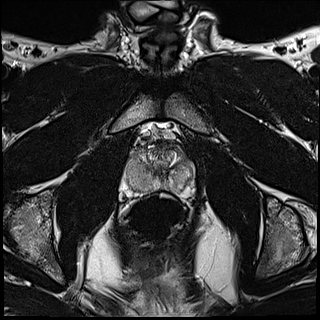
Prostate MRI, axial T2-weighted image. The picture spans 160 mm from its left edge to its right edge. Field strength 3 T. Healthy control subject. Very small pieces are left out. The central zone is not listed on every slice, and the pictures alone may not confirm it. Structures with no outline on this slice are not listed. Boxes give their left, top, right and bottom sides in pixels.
- The peripheral zone is at box left=127, top=159, right=191, bottom=194.